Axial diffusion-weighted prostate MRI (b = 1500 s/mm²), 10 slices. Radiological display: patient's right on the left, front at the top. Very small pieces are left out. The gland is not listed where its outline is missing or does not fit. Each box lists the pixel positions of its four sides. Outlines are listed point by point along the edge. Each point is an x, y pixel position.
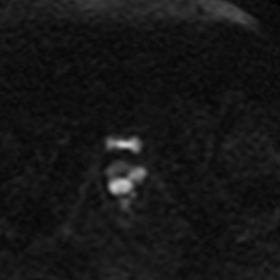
Picture 1. Prostate: box left=98, top=132, right=160, bottom=211. Lesion 1 is in the anterior gland on both sides of the midline, at (121, 141). Lesion 2 lies in the gland on both sides of the midline: box left=105, top=161, right=151, bottom=199.
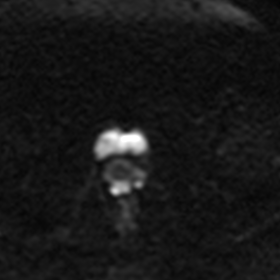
Picture 2. Prostate: box left=94, top=123, right=165, bottom=206. Lesion 1 (right anterior gland, crossing the midline): box left=94, top=123, right=153, bottom=158. Lesion 2 lies in the posterior gland on both sides of the midline: box left=105, top=163, right=151, bottom=199.
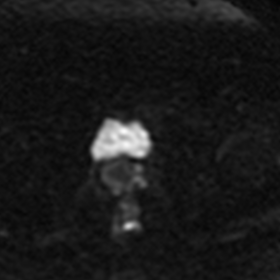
Picture 3. Position of the prostate: box left=91, top=113, right=165, bottom=208. Lesion 1 lies in the anterior gland on both sides of the midline: box left=91, top=113, right=153, bottom=161. Lesion 2 lies in the posterior gland on both sides of the midline: (138, 180).
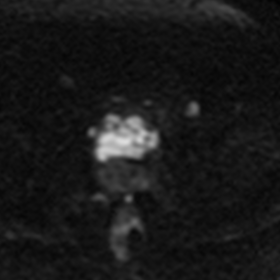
Picture 4. The prostate is at box left=91, top=128, right=160, bottom=204. Lesion 1 (anterior gland on both sides of the midline): box left=94, top=128, right=160, bottom=163.
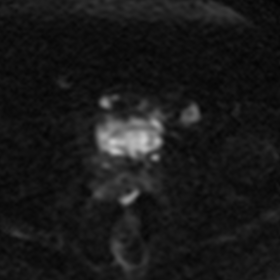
Picture 5. Lesion 1 (prostate region, across the midline): (138, 144).
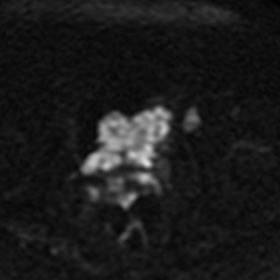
Picture 6. Lesion 1 lies in the prostate region, across the midline: (127, 140).
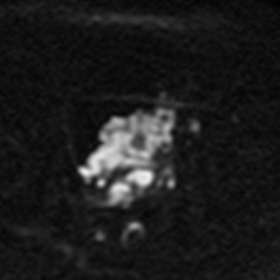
Picture 7. Position of the prostate: box left=77, top=111, right=172, bottom=204. Lesion 1 (gland on both sides of the midline, in 2 parts on this slice): box left=77, top=111, right=172, bottom=177; box left=103, top=168, right=165, bottom=204.
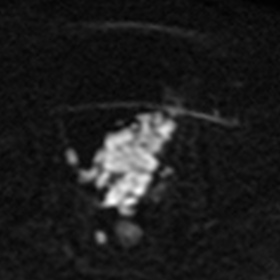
Picture 8. Lesion 1 (prostate region, across the midline): (132, 156).
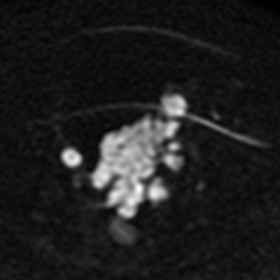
Picture 9. The prostate appears in 2 pieces: box left=56, top=116, right=169, bottom=218; box left=160, top=94, right=189, bottom=118. Lesion 1 (gland on both sides of the midline, in 2 parts on this slice): box left=89, top=116, right=169, bottom=218; box left=160, top=94, right=189, bottom=118. Lesion 3 is in the right side of the gland, at (68, 157).
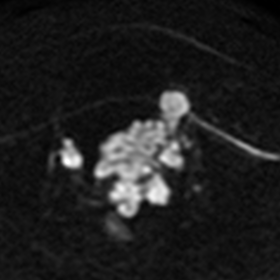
Picture 10. The prostate is at outline (161, 92) (183, 92) (196, 99) (196, 109) (188, 118) (172, 120) (172, 133) (184, 150) (184, 169) (181, 177) (170, 179) (167, 207) (144, 208) (137, 217) (132, 206) (106, 208) (97, 201) (105, 190) (105, 181) (92, 180) (86, 170) (63, 172) (58, 152) (65, 140) (79, 142) (84, 149) (92, 149) (116, 123) (153, 118). Lesion 1 lies in the left side of the gland, crossing the midline: box left=89, top=92, right=196, bottom=217. Lesion 3 lies in the right side of the gland: (71, 157).
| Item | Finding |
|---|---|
| Gland | largest cross-section on picture 10 |
| Lesion 1 | gland on both sides of the midline; pictures 1 to 10, largest on picture 10 |
| Lesion 2 | posterior gland on both sides of the midline; pictures 1 to 3; markedly hyperintense to the adjacent tissue on picture 1 |
| Lesion 3 | right side of the gland; pictures 9 to 10, largest on picture 10 |